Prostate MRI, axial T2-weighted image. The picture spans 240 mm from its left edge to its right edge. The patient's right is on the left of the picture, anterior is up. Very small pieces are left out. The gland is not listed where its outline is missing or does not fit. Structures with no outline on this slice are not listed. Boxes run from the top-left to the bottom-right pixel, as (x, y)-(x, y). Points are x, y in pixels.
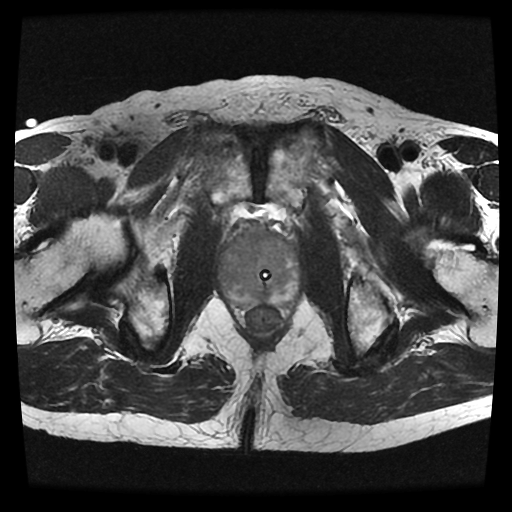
The prostate is at box (216, 222)-(302, 306). Position of the periprostatic fat: (280, 217). It lies anterior to the gland. The lesion lies in the right side of the gland, crossing the midline: box (219, 231)-(285, 285). It measures 34 x 24 mm. It occupies about 40% of the gland on this slice. On this slice the prostate is 40 mm wide and 39 mm front to back.